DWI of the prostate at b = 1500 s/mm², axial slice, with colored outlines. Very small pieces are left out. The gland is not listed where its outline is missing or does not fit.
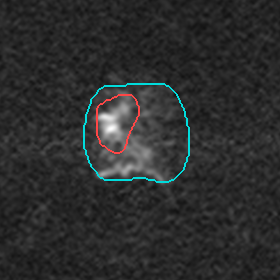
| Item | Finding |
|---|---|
| Cyan | prostate |
| Red | a lesion in the right side of the gland |
Relative to the tissue around it, the lesion is markedly hyperintense.